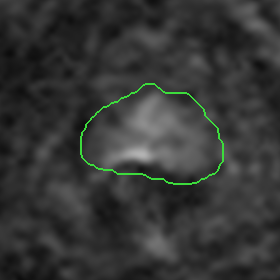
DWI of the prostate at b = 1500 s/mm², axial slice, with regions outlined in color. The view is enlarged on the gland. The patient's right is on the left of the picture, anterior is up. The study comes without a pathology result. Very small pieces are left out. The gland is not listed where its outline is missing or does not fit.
Outlined in green: the prostate gland.